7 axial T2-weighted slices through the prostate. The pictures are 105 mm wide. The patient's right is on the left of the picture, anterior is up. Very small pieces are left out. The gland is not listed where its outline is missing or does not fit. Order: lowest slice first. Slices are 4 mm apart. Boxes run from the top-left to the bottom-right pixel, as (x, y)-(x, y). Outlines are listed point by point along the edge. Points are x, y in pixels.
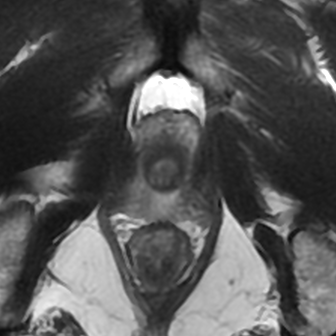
Picture 1, apex. The central gland is at box (144, 139)-(194, 192).
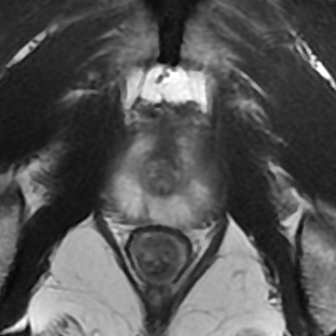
Picture 2, apex. Central gland: box (143, 150)-(182, 190).
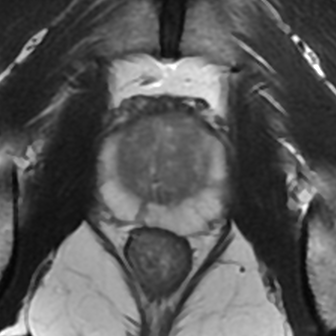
Picture 3, mid-gland. Central gland: box (118, 109)-(211, 201).
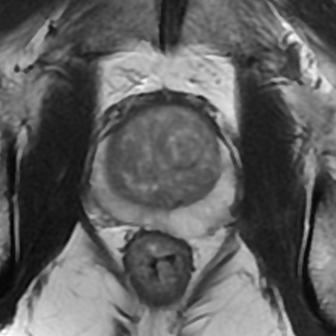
Picture 4, mid-gland. Central gland: box (105, 103)-(217, 206).
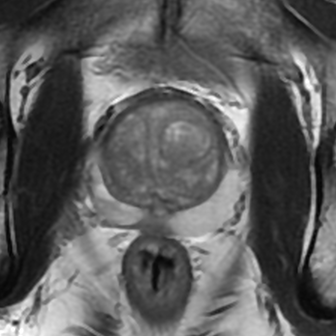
Picture 5, mid-gland. Position of the central gland: box (98, 102)-(220, 215). The lesion lies in the right posterior central gland: outline (115, 155) (120, 157) (127, 172) (152, 197) (152, 204) (128, 204) (111, 191) (110, 174).
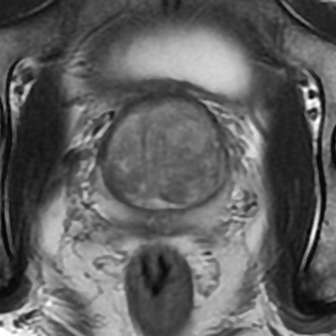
Picture 6, base. Central gland: box (95, 99)-(221, 215). The lesion (right posterior central gland): box (107, 159)-(141, 201).
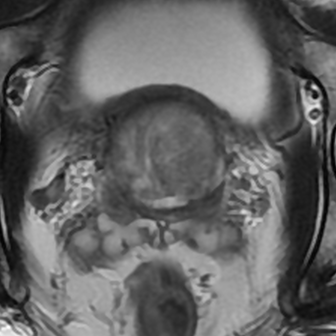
Picture 7, base. The central gland is at box (105, 90)-(226, 210).
The gland measures 52 x 47 x 28 mm (transverse x anteroposterior x craniocaudal), with an outlined volume of about 42 mL. The lesion: right posterior central gland, mid-gland to base, outlined on pictures 5 to 6, about 0.8 mL. Outlined periprostatic adipose tissue: about 13 mL, or 0.3 times the gland's volume.